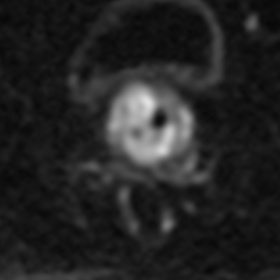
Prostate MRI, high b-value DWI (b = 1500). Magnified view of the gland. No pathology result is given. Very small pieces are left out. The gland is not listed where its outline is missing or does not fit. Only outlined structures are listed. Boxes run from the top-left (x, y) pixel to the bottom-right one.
Findings: The prostate is at box (87, 69) to (206, 177). The lesion lies in the right side of the gland, crossing the midline: box (98, 76) to (180, 170). It takes up about 55% of the gland's cross-section. It is markedly hyperintense to the adjacent prostate tissue.